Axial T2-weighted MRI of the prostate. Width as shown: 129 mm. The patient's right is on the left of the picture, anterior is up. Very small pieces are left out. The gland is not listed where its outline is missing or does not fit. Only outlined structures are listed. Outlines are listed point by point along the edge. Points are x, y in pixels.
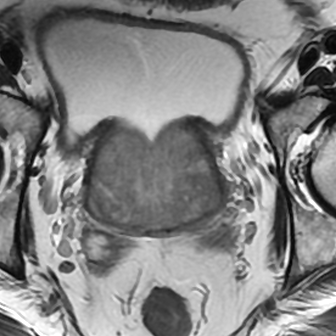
- This slice is at the base.
- The prostate is at outline 171,116 198,119 218,138 236,181 229,217 188,239 99,230 79,202 84,158 96,131 114,117 151,131.
- Position of the central gland: outline 118,121 150,138 170,124 196,127 229,177 223,212 181,236 127,232 101,221 87,203 89,160 98,137.
- No lesion is outlined on this slice.
- On this slice the prostate is 60 mm wide and 47 mm front to back.